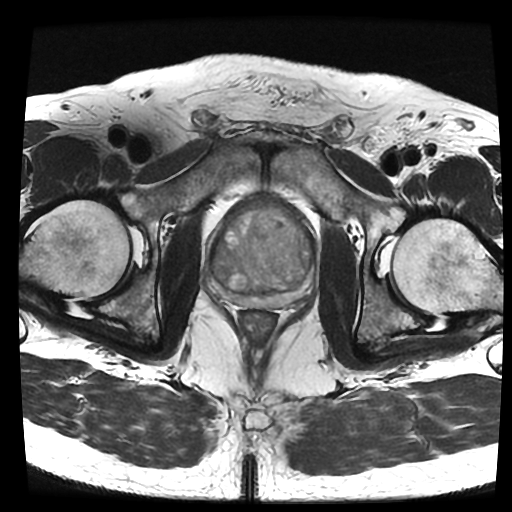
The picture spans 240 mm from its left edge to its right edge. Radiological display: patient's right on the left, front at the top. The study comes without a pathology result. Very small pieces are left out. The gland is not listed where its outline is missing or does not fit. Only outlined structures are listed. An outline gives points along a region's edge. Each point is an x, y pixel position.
- T2-weighted prostate MRI, transverse slice.
- Position of the prostate gland: outline 265,190 303,211 321,238 313,297 282,310 248,310 219,301 209,295 203,279 204,242 221,215 246,195.
- The central gland is at outline 263,206 281,209 306,230 315,261 305,283 297,290 268,296 239,295 214,286 205,270 208,249 235,214.
- Position of the periprostatic fat: outline 262,178 284,178 291,185 313,199 319,210 324,235 312,225 302,211 275,192 264,190 253,192 228,208 199,249 206,228 205,211 234,187 241,183. It lies anterior to and on both sides of the gland. In the midline the fat in front of the gland is 6 mm thick.
- The lesion lies in the right posterior central gland: outline 225,237 231,245 231,251 238,259 239,270 228,282 217,282 210,271 209,261 216,244. Size on this slice: 21 x 14 mm. Relative to the tissue around it, it is mildly hypointense.